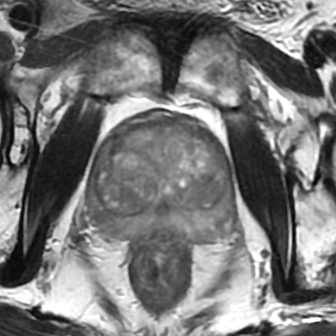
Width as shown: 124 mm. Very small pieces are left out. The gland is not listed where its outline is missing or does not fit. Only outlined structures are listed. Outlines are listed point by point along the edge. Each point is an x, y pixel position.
- Prostate MRI, axial T2-weighted image.
- Position of the prostate: outline 153,112 186,114 220,148 234,204 232,226 219,241 120,242 96,222 94,172 101,146 126,120.
- Position of the central gland: outline 159,117 190,123 209,138 225,175 219,207 127,216 107,211 100,168 110,140 136,119.
- The periprostatic adipose tissue is at outline 124,95 207,97 220,103 227,110 228,130 233,140 233,158 242,191 270,240 269,260 262,262 251,252 238,215 237,200 232,191 230,172 221,147 202,123 186,114 140,115 116,129 102,147 96,172 88,186 88,193 77,221 65,239 58,240 56,232 60,214 91,147 99,112 111,100. It lies anterior to and on both sides of the gland. Anterior midline fat thickness: 6 mm. Fat-to-gland area ratio on this slice: about 0.4.
- The lesion (left posterior central gland): outline 206,170 221,174 222,192 214,203 190,208 184,202 185,187. It measures 16 x 11 mm. It is mildly hypointense to the adjacent prostate tissue.
- About 65% of the gland's area here is central gland.